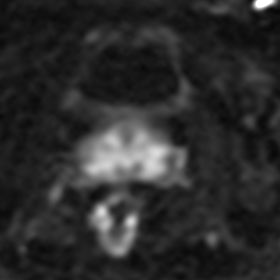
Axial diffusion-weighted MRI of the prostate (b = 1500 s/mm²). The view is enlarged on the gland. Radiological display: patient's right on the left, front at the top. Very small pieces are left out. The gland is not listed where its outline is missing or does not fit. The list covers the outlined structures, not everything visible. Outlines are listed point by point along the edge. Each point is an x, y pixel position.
- The prostate gland is at outline (97, 113) (140, 113) (160, 124) (187, 128) (197, 150) (193, 188) (171, 205) (78, 204) (59, 178) (58, 150) (68, 129).
- The lesion (gland on both sides of the midline): outline (151, 139) (174, 141) (173, 178) (157, 186) (137, 186) (129, 179) (110, 186) (78, 182) (81, 158) (96, 143) (140, 146). It takes up about 35% of the gland's cross-section. Relative to the tissue around it, it is markedly hyperintense.